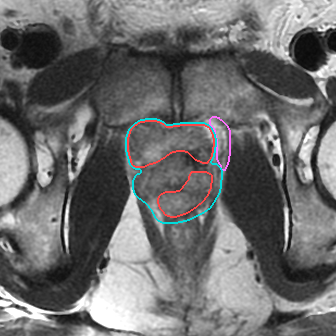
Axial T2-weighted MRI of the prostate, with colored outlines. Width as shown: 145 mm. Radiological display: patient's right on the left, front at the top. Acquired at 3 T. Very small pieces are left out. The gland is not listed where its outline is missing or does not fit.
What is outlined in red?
A lesion in the gland on both sides of the midline, in 2 parts on this slice.
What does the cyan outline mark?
The prostate.
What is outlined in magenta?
The periprostatic adipose tissue.